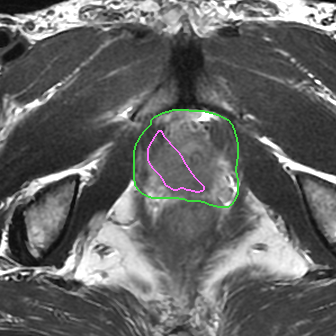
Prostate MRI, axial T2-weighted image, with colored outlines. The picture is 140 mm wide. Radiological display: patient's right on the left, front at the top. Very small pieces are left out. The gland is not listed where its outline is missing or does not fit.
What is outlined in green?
The prostate.
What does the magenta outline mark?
A lesion in the right side of the gland.